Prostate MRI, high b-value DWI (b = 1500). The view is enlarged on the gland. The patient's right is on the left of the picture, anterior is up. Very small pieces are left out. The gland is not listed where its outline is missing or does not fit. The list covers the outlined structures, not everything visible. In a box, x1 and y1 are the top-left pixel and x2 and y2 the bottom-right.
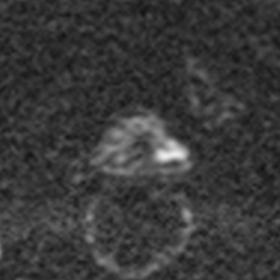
The prostate gland is at box x1=80 y1=94 x2=214 y2=190. The lesion is in the left side of the gland, at box x1=146 y1=124 x2=202 y2=178. It is hyperintense to the adjacent prostate tissue.